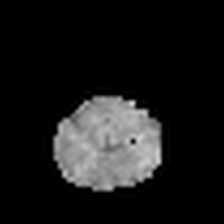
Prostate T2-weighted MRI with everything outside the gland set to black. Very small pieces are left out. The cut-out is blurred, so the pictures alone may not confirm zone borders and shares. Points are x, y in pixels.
Picture 1. Central gland: (109, 121).
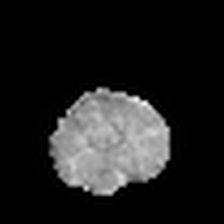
Picture 2. The central gland is at (102, 121).
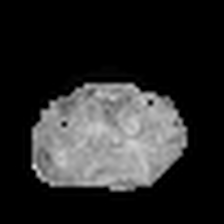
Picture 3. The central gland is at (113, 117).
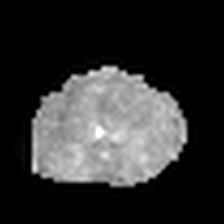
Picture 4. Central gland: (107, 106).
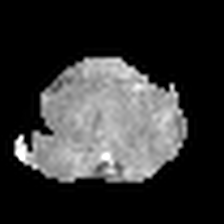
Picture 5. Position of the central gland: (105, 99).
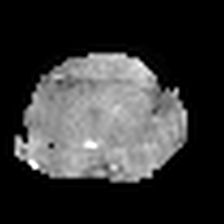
Picture 6. The central gland is at (105, 95).
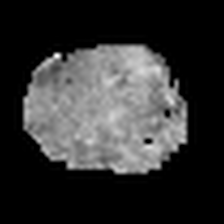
Picture 7. Position of the central gland: (123, 91).
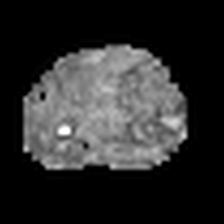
Picture 8. Position of the central gland: (117, 92).
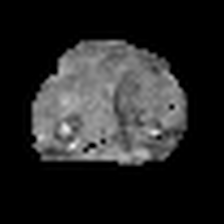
Picture 9. Position of the central gland: (104, 89).
Summary: About 55% of the outlined gland is central gland. About 45% of the outlined gland is peripheral zone.